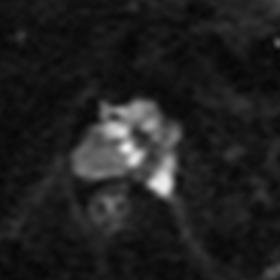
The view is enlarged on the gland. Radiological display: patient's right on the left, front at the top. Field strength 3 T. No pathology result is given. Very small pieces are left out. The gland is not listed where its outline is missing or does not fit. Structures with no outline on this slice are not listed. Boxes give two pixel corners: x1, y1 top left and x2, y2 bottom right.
{"study": "Prostate MRI, high b-value DWI (b = 1500)", "prostate": "box x1=62 y1=90 x2=185 y2=200", "lesion": "left side of the gland, crossing the midline; box x1=100 y1=104 x2=175 y2=189; about 45% of the gland's cross-section; hyperintense to the adjacent tissue"}